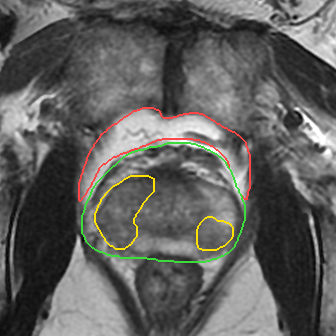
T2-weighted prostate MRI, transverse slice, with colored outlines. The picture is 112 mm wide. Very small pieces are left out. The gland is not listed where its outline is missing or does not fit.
{"red": "periprostatic fat", "green": "prostate", "yellow": "a lesion in the right side of the gland and a lesion in the left posterior gland"}